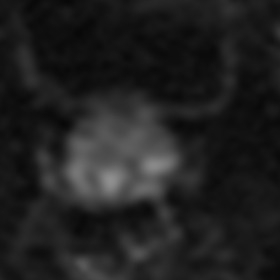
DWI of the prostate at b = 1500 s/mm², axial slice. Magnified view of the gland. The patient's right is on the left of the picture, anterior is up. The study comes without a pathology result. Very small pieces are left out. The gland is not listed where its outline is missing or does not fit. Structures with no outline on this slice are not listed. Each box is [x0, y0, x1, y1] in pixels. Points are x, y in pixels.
{"prostate gland": "box [54, 83, 194, 212]", "lesion": "prostate region, mostly right of the midline; (109, 179); hyperintense to the adjacent tissue"}